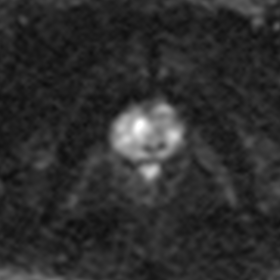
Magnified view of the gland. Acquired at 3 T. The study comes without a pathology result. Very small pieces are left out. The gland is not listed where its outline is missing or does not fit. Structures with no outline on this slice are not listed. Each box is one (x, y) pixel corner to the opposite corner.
Prostate MRI, high b-value DWI (b = 2000). Prostate gland: box (96, 89) to (186, 170). The lesion is in the right side of the gland, at box (118, 111) to (158, 147). It is markedly hyperintense to the adjacent prostate tissue.